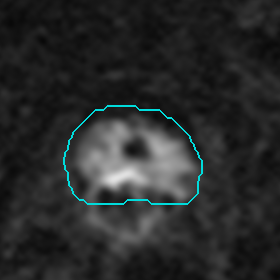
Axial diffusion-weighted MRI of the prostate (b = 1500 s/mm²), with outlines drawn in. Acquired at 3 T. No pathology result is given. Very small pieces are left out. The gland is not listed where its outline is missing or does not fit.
- Outlined in cyan: the prostate gland.